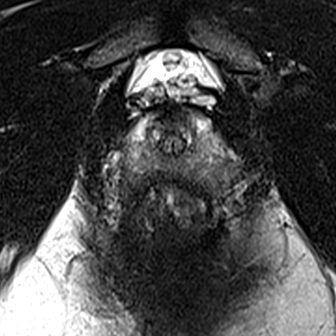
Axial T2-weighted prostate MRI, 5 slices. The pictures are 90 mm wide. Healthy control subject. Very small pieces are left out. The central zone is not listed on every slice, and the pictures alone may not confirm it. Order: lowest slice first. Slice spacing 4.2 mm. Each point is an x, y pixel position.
Picture 1. Anterior fibromuscular stroma: (166, 109).
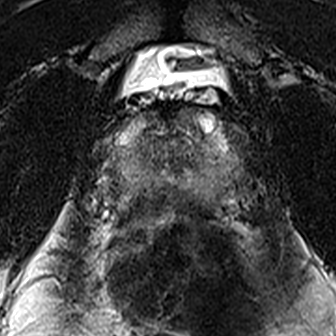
Picture 2. The anterior fibromuscular stroma is at (164, 112).
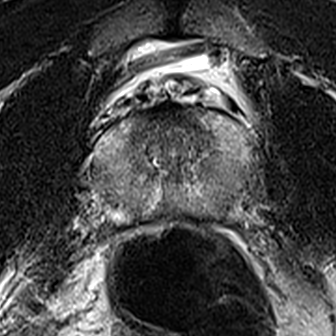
Picture 3. Position of the anterior fibromuscular stroma: (170, 109).
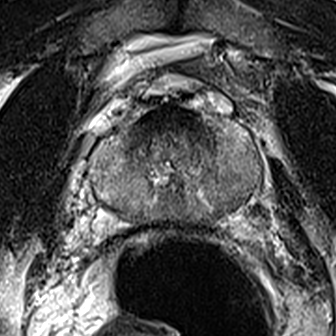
Picture 4. Position of the anterior fibromuscular stroma: (160, 116).
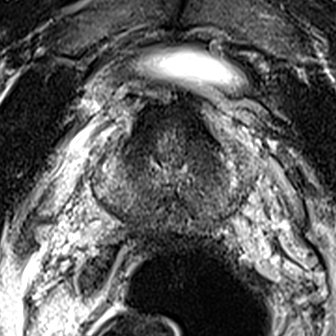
Picture 5. The peripheral zone (PZ) lies on both sides: on the right at (115, 185); on the left at (231, 189).
At its widest the gland measures about 45 mm transverse by 32 mm anteroposterior. About 25% of the outlined gland is transition zone.